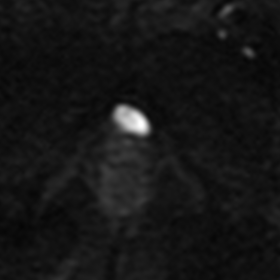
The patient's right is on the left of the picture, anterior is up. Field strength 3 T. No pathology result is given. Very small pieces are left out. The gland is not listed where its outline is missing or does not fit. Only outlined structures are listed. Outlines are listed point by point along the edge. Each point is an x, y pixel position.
Findings: Axial diffusion-weighted MRI of the prostate (b = 1500 s/mm²). Position of the prostate: outline 126,89 143,89 165,108 165,160 154,174 103,171 89,158 89,135 101,96. The lesion is in the anterior gland on both sides of the midline, at outline 111,101 133,101 151,110 156,118 155,141 120,137 106,124. It takes up about 30% of the gland's cross-section. It is markedly hyperintense to the adjacent prostate tissue.